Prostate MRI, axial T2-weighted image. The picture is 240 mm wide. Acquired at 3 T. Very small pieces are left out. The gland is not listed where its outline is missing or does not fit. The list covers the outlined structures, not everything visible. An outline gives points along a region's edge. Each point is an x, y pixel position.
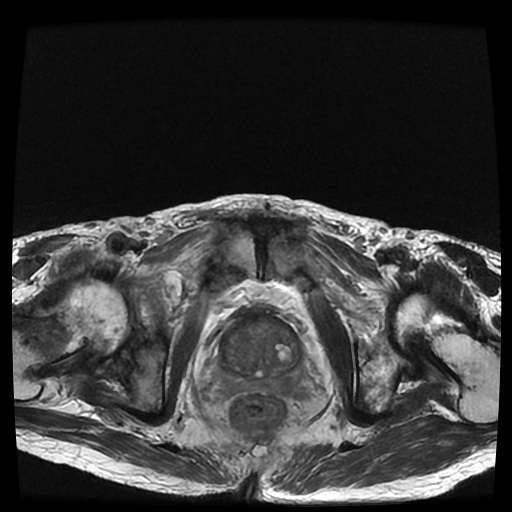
{"prostate": "outline 245,303 277,305 306,334 310,360 299,399 281,402 260,390 225,393 208,379 203,364 206,340 227,314", "central gland": "outline 258,306 276,312 292,328 303,357 297,365 268,377 238,377 222,361 223,338 230,326", "periprostatic fat": "outline 249,277 261,282 275,279 281,283 293,283 300,289 327,350 336,380 336,396 327,397 309,386 311,350 306,337 285,312 269,304 242,305 226,316 205,346 204,363 210,388 199,388 194,361 209,309 220,292; anterior to and on both sides of the gland; 11 mm thick in the anterior midline", "lesion": "left posterior gland; outline 290,371 297,379 296,389 290,397 281,398 277,394 277,382; 13 x 9 mm", "gland size": "49 x 45 mm (transverse x anteroposterior)"}